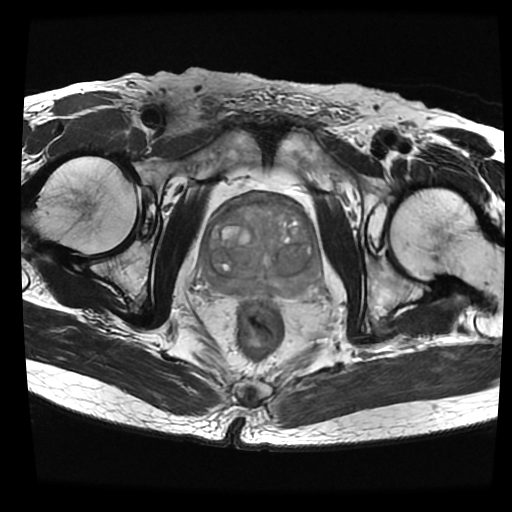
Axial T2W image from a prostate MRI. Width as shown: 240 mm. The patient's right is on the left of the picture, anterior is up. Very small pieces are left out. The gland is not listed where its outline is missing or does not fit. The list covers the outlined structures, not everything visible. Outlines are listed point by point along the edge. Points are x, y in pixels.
- This slice is at the mid-gland.
- The prostate gland is at outline (252, 188) (297, 198) (314, 222) (324, 283) (304, 299) (232, 299) (201, 281) (196, 256) (208, 217) (224, 199).
- The central gland is at outline (251, 198) (279, 202) (300, 212) (315, 251) (303, 270) (252, 281) (231, 281) (213, 272) (207, 248) (211, 228) (229, 207).
- Periprostatic fat: outline (245, 162) (284, 166) (309, 180) (321, 213) (329, 253) (344, 283) (345, 300) (342, 303) (333, 301) (325, 286) (315, 228) (302, 205) (277, 191) (253, 189) (225, 200) (209, 218) (195, 260) (194, 299) (186, 308) (177, 306) (173, 293) (178, 269) (204, 214) (210, 190) (222, 174). It is outlined anterior to and on both sides of the prostate. In the midline the fat in front of the gland is 12 mm thick.
- The lesion lies in the left posterior central gland: outline (294, 242) (301, 242) (304, 246) (306, 262) (297, 268) (279, 272) (273, 265) (276, 249). Size on this slice: 17 x 13 mm. Relative to the tissue around it, it is mildly hypointense.